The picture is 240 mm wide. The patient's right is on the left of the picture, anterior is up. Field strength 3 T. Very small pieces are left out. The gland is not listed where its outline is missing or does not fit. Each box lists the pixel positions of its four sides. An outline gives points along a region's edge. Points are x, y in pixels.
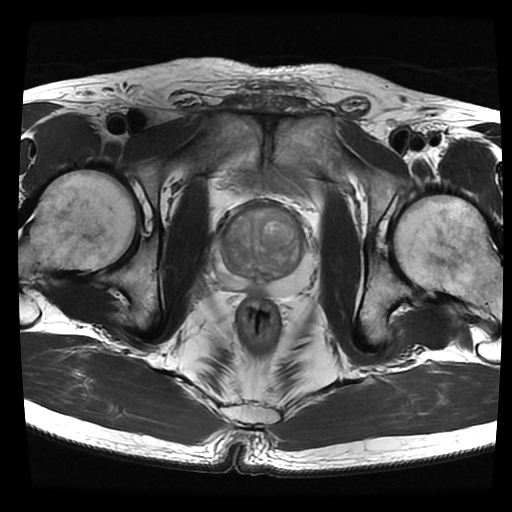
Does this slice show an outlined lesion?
Yes, one.
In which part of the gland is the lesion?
In the right posterior central gland.
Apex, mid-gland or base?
Mid-gland.
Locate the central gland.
Box left=219, top=208, right=300, bottom=283.
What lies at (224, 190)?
The periprostatic fat.
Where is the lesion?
Outline (230, 243) (234, 245) (238, 254) (255, 271) (255, 276) (239, 276) (228, 268) (227, 256).
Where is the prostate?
Box left=206, top=198, right=317, bottom=299.